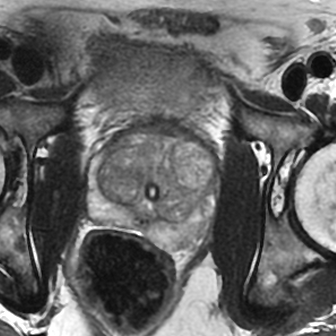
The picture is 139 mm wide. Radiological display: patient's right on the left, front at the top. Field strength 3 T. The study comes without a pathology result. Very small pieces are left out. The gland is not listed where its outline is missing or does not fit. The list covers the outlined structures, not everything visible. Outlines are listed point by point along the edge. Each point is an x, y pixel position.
Axial T2-weighted MRI of the prostate. Position of the prostate: outline (151, 121) (199, 130) (223, 160) (224, 181) (210, 232) (186, 250) (156, 249) (136, 231) (93, 223) (84, 209) (89, 152) (116, 129). The central gland is at outline (152, 135) (185, 140) (215, 163) (217, 179) (209, 198) (181, 224) (124, 215) (102, 202) (94, 187) (95, 167) (104, 153). Periprostatic fat, in 2 parts: outline (89, 86) (93, 87) (113, 130) (102, 135) (93, 144) (88, 152) (85, 165) (81, 167) (81, 144) (76, 124) (76, 108) (82, 91); outline (227, 93) (233, 95) (236, 130) (222, 162) (215, 140) (199, 119). It is outlined on both sides of the prostate. Fat-to-gland area ratio on this slice: about 0.2. This slice has no outlined lesion. The gland measures 58 mm transverse by 52 mm anteroposterior on this slice. About 60% of the gland's area here is central gland.